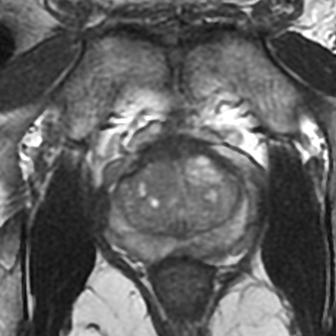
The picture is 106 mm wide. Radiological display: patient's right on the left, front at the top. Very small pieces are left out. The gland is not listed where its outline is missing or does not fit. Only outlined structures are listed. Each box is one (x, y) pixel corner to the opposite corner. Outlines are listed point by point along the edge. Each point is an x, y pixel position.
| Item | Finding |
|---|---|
| Study | T2-weighted prostate MRI, transverse slice |
| Level | mid-gland |
| Prostate gland | box (109, 126) to (255, 262) |
| Central gland | box (118, 132) to (249, 242) |
| Periprostatic fat | outline 138,86 161,89 176,107 190,104 212,92 224,92 246,104 268,139 269,166 195,130 173,126 159,129 128,148 109,181 96,188 89,178 90,162 105,116 120,98; anterior to and on both sides of the gland; 6 mm thick in the anterior midline; 0.5 times the gland's area |
| Lesion | none outlined |
| Gland size | 46 x 43 mm (transverse x anteroposterior) |
| Central gland share | about 70% of the gland's area |